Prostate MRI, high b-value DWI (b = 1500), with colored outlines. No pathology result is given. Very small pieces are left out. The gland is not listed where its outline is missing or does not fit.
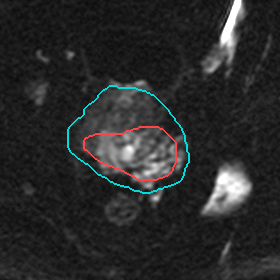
Outlined in cyan: the prostate gland. Red: a lesion in the gland on both sides of the midline.
Relative to the tissue around it, the lesion is markedly hyperintense.